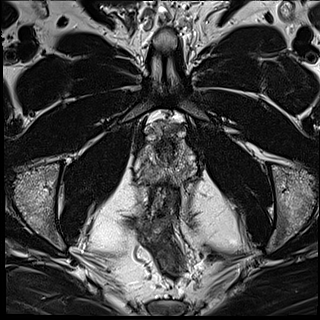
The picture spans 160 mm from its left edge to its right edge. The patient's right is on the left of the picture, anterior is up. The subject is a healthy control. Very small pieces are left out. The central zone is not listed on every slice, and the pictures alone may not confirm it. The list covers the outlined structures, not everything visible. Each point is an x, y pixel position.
- Prostate MRI, axial T2-weighted image.
- Position of the peripheral zone (PZ): (184, 169).
- The anterior fibromuscular stroma is at (165, 142).